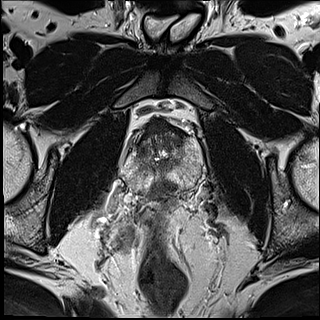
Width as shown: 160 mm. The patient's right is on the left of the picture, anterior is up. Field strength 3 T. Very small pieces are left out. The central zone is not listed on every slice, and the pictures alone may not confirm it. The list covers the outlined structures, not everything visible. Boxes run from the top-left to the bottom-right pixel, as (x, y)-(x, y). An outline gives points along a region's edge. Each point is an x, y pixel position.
- Axial T2W image from a prostate MRI.
- The peripheral zone (PZ) lies on both sides: on the right at outline (133, 146) (138, 148) (143, 164) (148, 169) (161, 174) (161, 177) (156, 180) (144, 193) (135, 193) (129, 180) (124, 174) (125, 163) (129, 158) (131, 152) (130, 149); on the left at outline (185, 138) (196, 138) (201, 147) (202, 172) (189, 188) (181, 189) (175, 181) (166, 179) (165, 175) (178, 168) (187, 159) (188, 149).
- Transition zone: box (139, 132)-(186, 173).
- Anterior fibromuscular stroma: outline (156, 126) (176, 127) (185, 131) (188, 136) (183, 136) (176, 132) (161, 132) (149, 136) (141, 143) (138, 147) (138, 142) (145, 132) (149, 128).
- The peripheral zone is hyperintense to the transition zone.